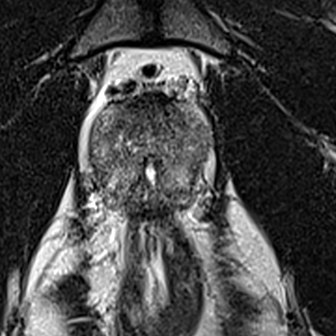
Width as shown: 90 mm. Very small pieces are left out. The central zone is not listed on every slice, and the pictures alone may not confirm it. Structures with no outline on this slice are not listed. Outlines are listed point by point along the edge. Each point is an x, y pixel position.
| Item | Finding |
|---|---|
| Study | Axial T2-weighted MRI of the prostate |
| Peripheral zone | right outline 111,105 127,108 129,116 123,125 119,150 121,156 140,171 140,179 118,208 110,206 103,197 93,166 95,119; left outline 174,100 186,100 197,107 209,130 205,176 192,202 183,202 175,192 177,187 164,175 186,136 186,123 |
| Transition zone (TZ) | outline 146,101 173,105 186,122 185,139 167,164 157,154 143,156 139,163 121,155 123,124 132,108 |
| Anterior fibromuscular stroma (AFMS) | outline 146,92 160,92 171,100 169,103 155,101 129,103 135,96 |
| Gland size | 31 x 33 mm (transverse x anteroposterior) |